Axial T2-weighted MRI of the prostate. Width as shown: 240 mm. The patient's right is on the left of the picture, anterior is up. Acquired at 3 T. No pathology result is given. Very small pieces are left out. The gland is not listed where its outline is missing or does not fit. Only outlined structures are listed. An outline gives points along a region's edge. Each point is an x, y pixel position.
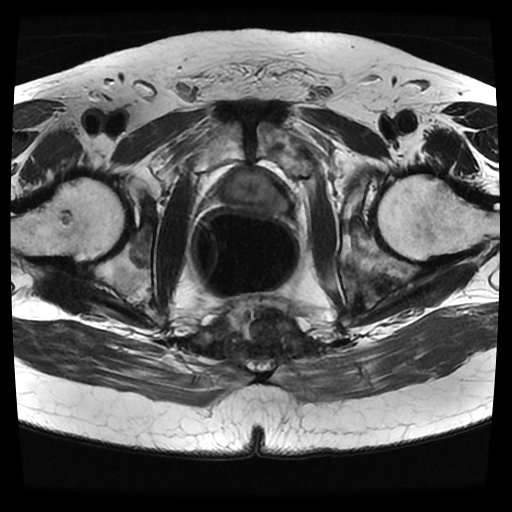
Level: mid-gland. Position of the prostate: outline (239, 163) (259, 164) (284, 180) (300, 200) (299, 222) (219, 206) (210, 187). Periprostatic fat, in 2 parts: outline (229, 155) (236, 159) (236, 165) (229, 166) (214, 179) (209, 187) (212, 204) (202, 204) (197, 209) (192, 223) (188, 223) (190, 191) (195, 175) (207, 165); outline (265, 155) (270, 155) (272, 158) (283, 164) (306, 188) (308, 192) (307, 203) (310, 210) (308, 233) (304, 233) (302, 230) (302, 199) (300, 195) (276, 172) (262, 165) (261, 158). It is outlined on both sides of the prostate. Fat-to-gland area ratio on this slice: about 0.5. The lesion (left side of the gland): outline (267, 184) (277, 185) (286, 194) (291, 202) (290, 212) (280, 214) (264, 206) (261, 201) (261, 191). Size on this slice: 17 x 11 mm. The gland measures 41 mm transverse by 27 mm anteroposterior on this slice.